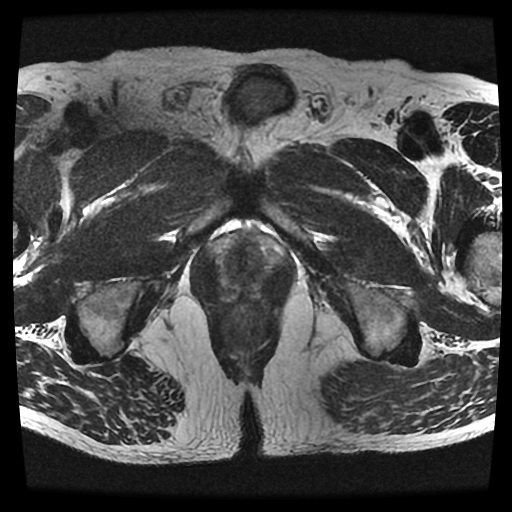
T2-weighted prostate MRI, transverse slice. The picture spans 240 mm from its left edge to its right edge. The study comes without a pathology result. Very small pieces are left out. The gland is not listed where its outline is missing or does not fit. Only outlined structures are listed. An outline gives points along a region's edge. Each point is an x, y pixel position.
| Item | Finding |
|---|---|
| Level | apex |
| Prostate gland | outline (238, 229) (262, 232) (285, 249) (279, 276) (259, 302) (230, 303) (215, 290) (214, 246) |
| Central gland | outline (243, 240) (259, 242) (266, 261) (258, 280) (238, 288) (224, 272) (224, 256) (233, 243) |
| Periprostatic fat | outline (241, 214) (274, 222) (280, 227) (281, 240) (255, 229) (236, 229) (221, 239) (209, 242) (210, 233) (215, 228) (229, 218); anterior to the gland |
| Lesion | none outlined |
| Gland size | 33 x 34 mm (transverse x anteroposterior) |